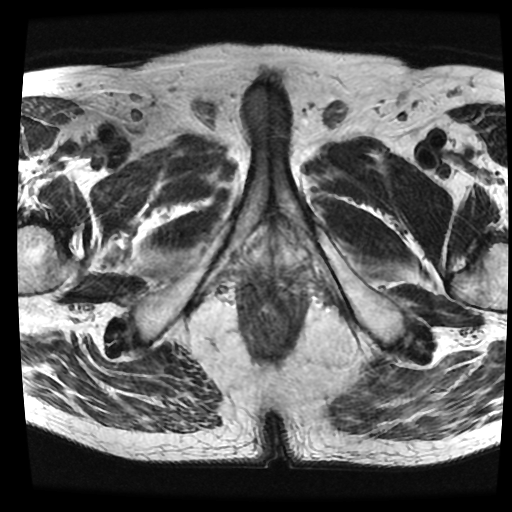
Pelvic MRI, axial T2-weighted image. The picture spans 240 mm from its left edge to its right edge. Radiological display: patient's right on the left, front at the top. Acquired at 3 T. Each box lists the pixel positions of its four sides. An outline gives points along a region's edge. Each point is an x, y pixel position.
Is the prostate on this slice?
No. The slice lies below the apex of the gland.